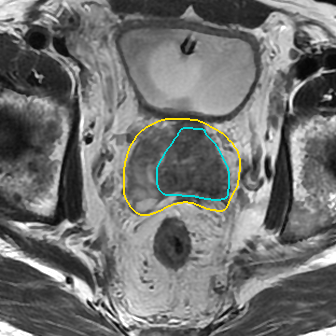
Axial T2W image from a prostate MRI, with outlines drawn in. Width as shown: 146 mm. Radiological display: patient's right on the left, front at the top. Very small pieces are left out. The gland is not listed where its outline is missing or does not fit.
Outlined in yellow: the prostate. The cyan line outlines a lesion in the left side of the gland, crossing the midline.
This slice is at the base. The lesion is hypointense to the adjacent prostate tissue. The gland measures 50 mm transverse by 41 mm anteroposterior on this slice.